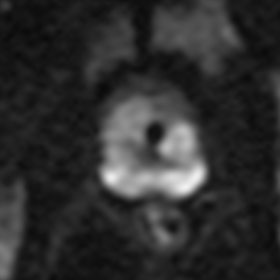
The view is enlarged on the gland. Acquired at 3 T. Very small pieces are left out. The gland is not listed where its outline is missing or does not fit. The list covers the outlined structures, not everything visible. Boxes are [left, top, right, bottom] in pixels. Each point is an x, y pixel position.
{"study": "Prostate MRI, high b-value DWI (b = 1500)", "prostate": "box [98, 79, 218, 203]", "lesion": "left posterior gland; (188, 180); hyperintense to the adjacent tissue"}